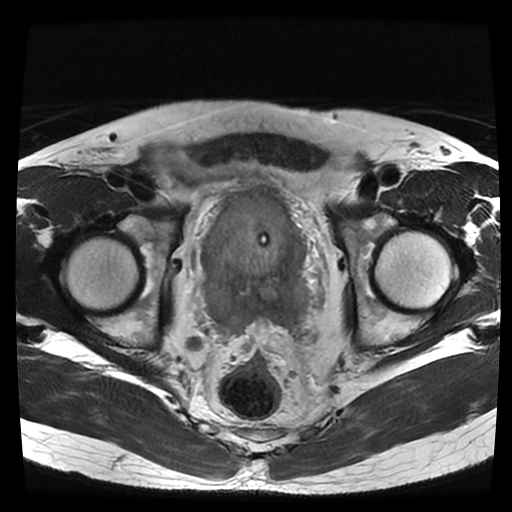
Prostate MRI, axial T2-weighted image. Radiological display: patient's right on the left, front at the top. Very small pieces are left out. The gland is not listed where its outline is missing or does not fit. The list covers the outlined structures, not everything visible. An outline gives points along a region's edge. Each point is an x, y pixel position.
- This slice is at the mid-gland.
- Position of the prostate: outline 256,186 270,186 285,199 308,239 304,283 310,321 299,342 264,321 239,332 219,331 205,307 200,276 204,234 226,196.
- Position of the central gland: outline 244,214 272,215 288,229 287,257 269,277 240,278 220,260 220,234.
- Periprostatic fat, in 2 parts: outline 214,194 221,197 202,234 197,282 212,345 207,361 188,371 166,340 170,282 185,214 196,200; outline 289,194 314,199 329,210 335,225 337,246 346,256 350,280 349,338 322,380 315,368 311,344 316,326 311,297 311,244 304,216. It lies posterior to and on both sides of the gland.
- The lesion lies in the posterior peripheral zone on both sides of the midline: outline 291,229 300,231 304,240 302,329 291,330 261,316 221,327 208,291 212,281 223,273 251,281 274,276 286,258. It occupies about 40% of the gland on this slice. Relative to the tissue around it, it is mildly hypointense.